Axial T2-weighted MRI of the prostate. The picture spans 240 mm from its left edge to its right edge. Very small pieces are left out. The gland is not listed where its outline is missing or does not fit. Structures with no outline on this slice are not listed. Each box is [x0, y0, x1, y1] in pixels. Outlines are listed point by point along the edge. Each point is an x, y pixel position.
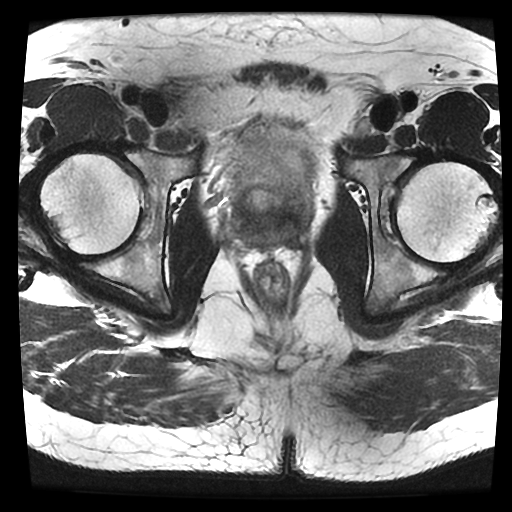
Findings: The prostate is at box [224, 184, 319, 255]. The periprostatic adipose tissue appears in 2 pieces: outline 213,137 223,139 229,148 232,197 212,238 199,198 198,181 203,151; outline 327,144 332,145 337,156 339,203 335,215 326,226 320,240 313,245 321,206 314,192 314,165 319,152. It lies on both sides of the gland. The lesion is in the gland on both sides of the midline, at box [241, 198, 313, 251]. Size on this slice: 36 x 25 mm. It takes up about 45% of the gland's cross-section. It is hypointense to the adjacent prostate tissue.